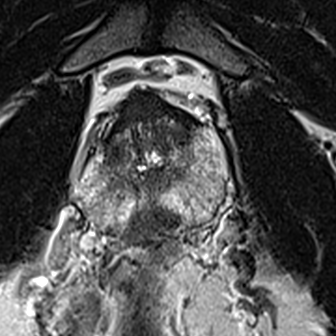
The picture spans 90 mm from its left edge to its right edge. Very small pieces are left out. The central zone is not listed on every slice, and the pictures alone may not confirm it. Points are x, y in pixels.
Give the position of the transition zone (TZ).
(154, 156).
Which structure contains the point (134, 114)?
The anterior fibromuscular stroma (AFMS).
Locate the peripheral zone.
(111, 204); (204, 189).
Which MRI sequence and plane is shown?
Prostate MRI, axial T2-weighted image.